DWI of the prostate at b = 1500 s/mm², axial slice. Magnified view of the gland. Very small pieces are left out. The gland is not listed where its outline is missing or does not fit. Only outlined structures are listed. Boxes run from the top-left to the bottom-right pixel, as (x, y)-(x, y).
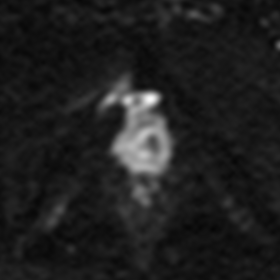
Position of the prostate: box (112, 98)-(185, 184). No lesion is outlined on this slice.